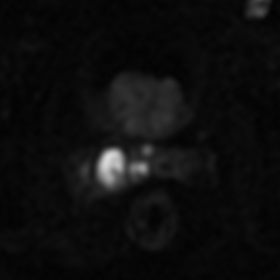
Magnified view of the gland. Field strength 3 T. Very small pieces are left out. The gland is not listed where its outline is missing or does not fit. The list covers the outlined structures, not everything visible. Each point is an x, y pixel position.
Prostate MRI, high b-value DWI (b = 1500). The lesion lies in the prostate region, across the midline: (112, 164).